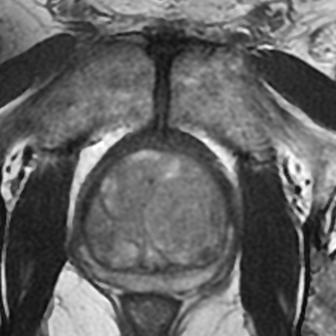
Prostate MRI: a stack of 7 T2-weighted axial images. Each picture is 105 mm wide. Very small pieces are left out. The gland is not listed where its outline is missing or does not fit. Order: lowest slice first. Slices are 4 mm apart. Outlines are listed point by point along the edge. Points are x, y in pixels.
Picture 1, mid-gland. Position of the periprostatic fat: outline (134, 113) (176, 113) (215, 131) (238, 154) (248, 200) (235, 194) (229, 184) (226, 169) (215, 153) (198, 138) (173, 122) (147, 122) (140, 129) (106, 145) (100, 151) (98, 161) (93, 167) (84, 169) (80, 173) (70, 191) (69, 174) (77, 160) (78, 151) (95, 137) (102, 123) (127, 119). The lesion lies in the right central gland: outline (111, 170) (113, 173) (110, 182) (89, 216) (87, 230) (83, 230) (77, 221) (77, 206) (81, 197) (92, 179).
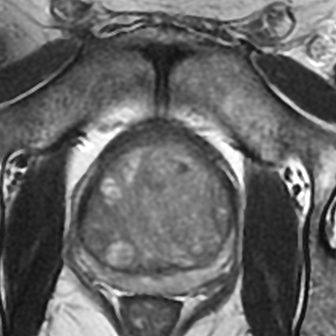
Picture 2, mid-gland. Periprostatic fat: outline (157, 98) (189, 98) (235, 131) (247, 163) (250, 183) (232, 169) (230, 162) (216, 147) (187, 125) (167, 116) (151, 117) (133, 124) (105, 143) (62, 204) (72, 174) (71, 148) (115, 111) (126, 105). The lesion lies in the right posterior central gland: outline (100, 186) (122, 224) (122, 236) (105, 254) (89, 254) (78, 237) (77, 223) (87, 198).
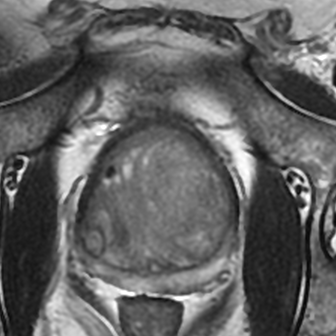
Picture 3, mid-gland. Periprostatic fat: outline (109, 72) (130, 72) (135, 84) (172, 84) (184, 78) (202, 78) (216, 84) (227, 95) (257, 144) (250, 222) (238, 176) (212, 129) (179, 104) (150, 104) (124, 114) (107, 147) (84, 164) (69, 193) (57, 229) (56, 199) (48, 169) (51, 139) (69, 100). The lesion is in the right posterior peripheral zone, at outline (78, 217) (86, 219) (86, 233) (84, 248) (74, 251) (74, 226).
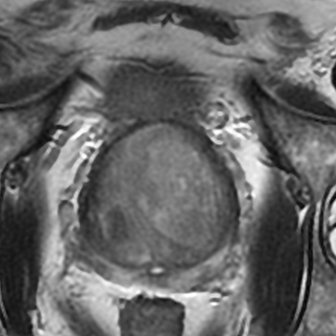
Picture 4, mid-gland. The prostate is at outline (163, 118) (221, 137) (252, 204) (249, 243) (233, 273) (195, 297) (103, 284) (84, 271) (69, 242) (91, 157) (109, 139).
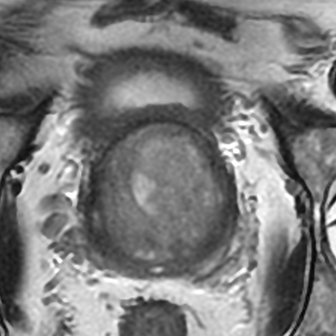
Picture 5, mid-gland. Position of the prostate: outline (155, 116) (201, 127) (225, 152) (245, 195) (245, 246) (217, 282) (132, 279) (91, 262) (74, 237) (71, 210) (82, 170) (111, 137).
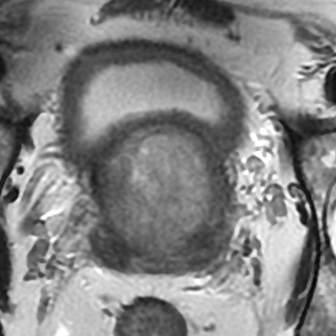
Picture 6, base. The prostate is at outline (161, 115) (215, 133) (239, 190) (239, 234) (229, 256) (192, 278) (116, 273) (91, 247) (100, 154) (119, 134).
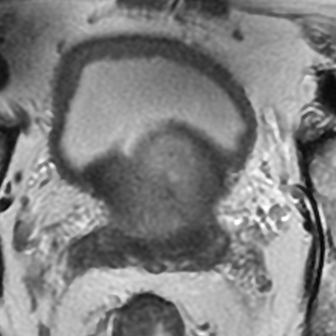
Picture 7, base. The prostate is at outline (167, 130) (191, 134) (212, 149) (222, 196) (183, 236) (127, 246) (107, 228) (97, 173) (111, 158) (133, 157).
Largest cross-section: about 55 x 56 mm (transverse x anteroposterior). The lesion: right central gland, mid-gland, outlined on pictures 1 to 3, largest on picture 2 (21 x 14 mm), about 1.3 mL; mildly hypointense to the adjacent tissue on picture 2. The outlined periprostatic fat has a volume of about 7.4 mL, 0.1 times that of the gland.